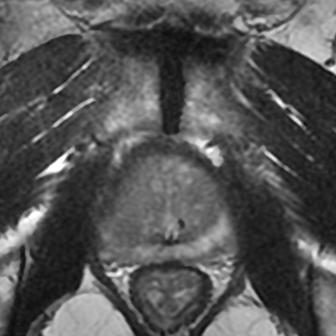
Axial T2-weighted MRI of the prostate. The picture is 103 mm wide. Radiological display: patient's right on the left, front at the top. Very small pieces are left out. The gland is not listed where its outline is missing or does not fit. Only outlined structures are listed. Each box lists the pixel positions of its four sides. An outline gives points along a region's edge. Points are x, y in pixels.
{"level": "apex", "prostate gland": "box left=97, top=146, right=237, bottom=268", "central gland": "box left=118, top=155, right=217, bottom=248", "periprostatic fat": "outline (146, 123) (157, 123) (165, 131) (179, 126) (199, 130) (225, 148) (228, 153) (225, 166) (222, 169) (213, 167) (207, 160) (196, 156) (181, 143) (150, 138) (129, 156) (113, 176) (109, 176) (110, 157) (118, 140) (132, 129); anterior to the gland; 4 mm thick in the anterior midline; 0.2 times the gland's area", "lesion": "none outlined", "central gland share": "about 55% of the gland's area"}